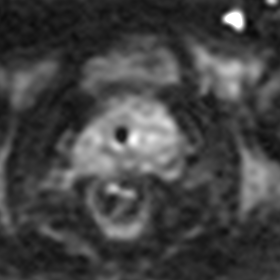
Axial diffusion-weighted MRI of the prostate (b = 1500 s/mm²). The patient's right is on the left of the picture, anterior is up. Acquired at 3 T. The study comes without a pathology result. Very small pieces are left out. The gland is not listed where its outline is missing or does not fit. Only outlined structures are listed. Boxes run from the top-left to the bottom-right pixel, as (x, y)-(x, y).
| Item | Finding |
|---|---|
| Prostate | box (65, 88)-(195, 177) |
| Lesion | none outlined |